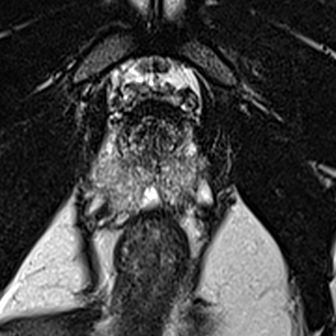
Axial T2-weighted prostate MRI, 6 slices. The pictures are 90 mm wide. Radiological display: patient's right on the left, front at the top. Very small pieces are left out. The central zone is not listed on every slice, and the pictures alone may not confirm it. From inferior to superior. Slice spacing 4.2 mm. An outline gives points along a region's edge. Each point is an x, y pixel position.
Picture 1. Anterior fibromuscular stroma: outline 140,103 168,103 183,114 183,124 176,127 165,118 147,116 131,125 127,118.
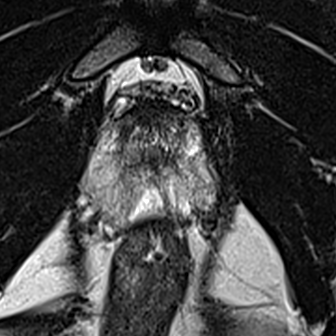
Picture 2. Position of the anterior fibromuscular stroma: outline 135,106 176,106 181,113 159,119 127,117.
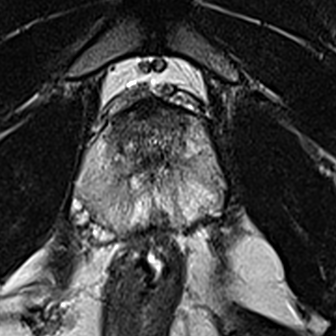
Picture 3. Anterior fibromuscular stroma: outline 138,103 164,103 167,108 158,110 153,118 121,116.
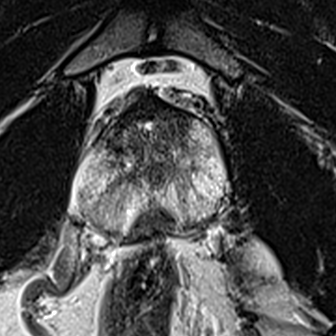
Picture 4. The anterior fibromuscular stroma is at outline 143,106 180,106 187,118 172,119 151,114 142,119 120,119 133,108.
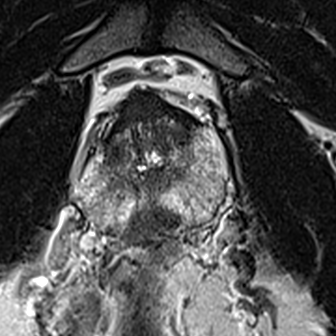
Picture 5. Position of the anterior fibromuscular stroma: outline 141,106 167,106 169,108 177,108 194,116 199,124 191,125 176,117 151,117 142,119 124,127 112,138 107,145 106,138 114,129 120,117 131,108 139,108.
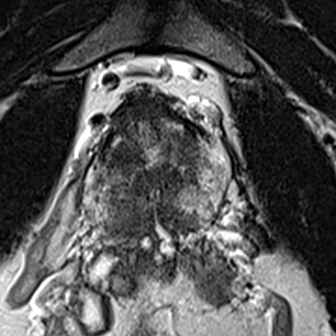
Picture 6. Peripheral zone (PZ): outline 199,136 218,138 231,155 226,188 209,214 191,215 172,209 154,209 125,222 105,222 93,218 86,207 84,193 98,155 114,168 118,184 126,194 139,203 167,203 190,182 190,174 196,163 196,139.
Largest cross-section: about 41 x 37 mm (transverse x anteroposterior). About 30% of the outlined gland is transition zone.